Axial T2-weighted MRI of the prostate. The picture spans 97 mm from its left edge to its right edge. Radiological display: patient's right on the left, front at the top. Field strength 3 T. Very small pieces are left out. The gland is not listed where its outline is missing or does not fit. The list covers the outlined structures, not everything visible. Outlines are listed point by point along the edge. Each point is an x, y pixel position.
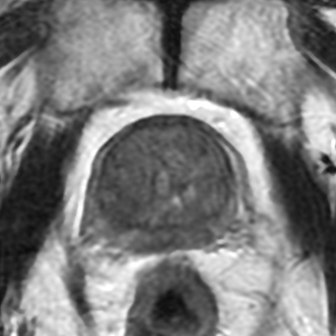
- This slice is at the mid-gland.
- Prostate gland: outline 149,117 203,124 235,152 246,206 229,244 135,259 96,242 88,191 97,155 124,124.
- Central gland: outline 151,124 191,125 223,146 231,182 214,220 137,230 104,213 106,156 126,132.
- Periprostatic fat: outline 140,87 199,88 252,121 265,146 281,215 275,247 260,247 252,239 249,188 239,161 212,131 179,119 130,124 111,138 86,199 83,236 67,239 59,205 73,141 101,100. It lies anterior to and on both sides of the gland. Anterior midline fat thickness: 9 mm. Fat-to-gland area ratio on this slice: about 0.7.
- This slice has no outlined lesion.
- The central gland makes up about 60% of the gland's cross-section.